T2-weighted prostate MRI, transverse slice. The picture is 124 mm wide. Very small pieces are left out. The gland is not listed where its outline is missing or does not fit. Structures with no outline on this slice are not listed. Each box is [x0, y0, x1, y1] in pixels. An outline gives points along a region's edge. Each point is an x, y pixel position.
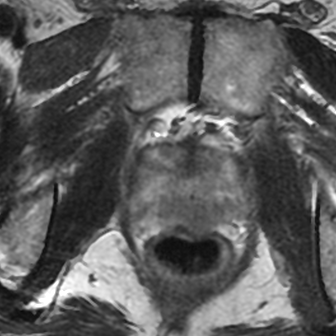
- The slice passes through the prostate at the mid-gland.
- Position of the prostate gland: box [127, 139, 251, 241].
- Periprostatic fat: outline 170,98 196,98 224,110 242,128 246,154 198,139 157,139 127,151 125,144 138,118 154,104. It lies anterior to the gland. In the midline the fat in front of the gland is 15 mm thick.
- The lesion (posterior gland on both sides of the midline): box [133, 192, 245, 233]. Size on this slice: 42 x 15 mm. It takes up about 35% of the gland's cross-section. Relative to the tissue around it, it is mildly hypointense.
- On this slice the prostate is 46 mm wide and 38 mm front to back.